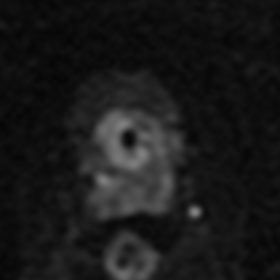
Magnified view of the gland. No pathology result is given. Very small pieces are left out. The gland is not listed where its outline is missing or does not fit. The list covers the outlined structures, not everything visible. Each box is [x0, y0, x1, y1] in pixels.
DWI of the prostate at b = 1500 s/mm², axial slice. The lesion lies in the prostate region, across the midline: box [80, 103, 178, 178].